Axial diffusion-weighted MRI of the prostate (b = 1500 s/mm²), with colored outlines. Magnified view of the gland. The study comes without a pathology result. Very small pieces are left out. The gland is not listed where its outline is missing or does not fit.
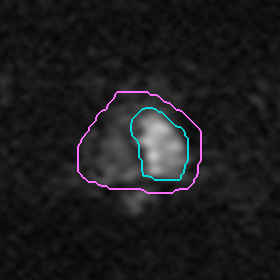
Outlined in magenta: the prostate gland. The cyan line outlines a lesion in the left side of the gland.
Relative to the tissue around it, the lesion is markedly hyperintense.